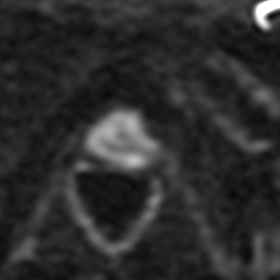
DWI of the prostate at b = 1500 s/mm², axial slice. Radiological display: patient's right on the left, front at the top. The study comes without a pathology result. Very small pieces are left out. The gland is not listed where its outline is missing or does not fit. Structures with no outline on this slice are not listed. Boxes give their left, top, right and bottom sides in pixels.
- Prostate: box left=72, top=92, right=188, bottom=200.
- The lesion is in the left side of the gland, crossing the midline, at box left=112, top=124, right=168, bottom=184. It takes up about 25% of the gland's cross-section. Relative to the tissue around it, it is markedly hyperintense.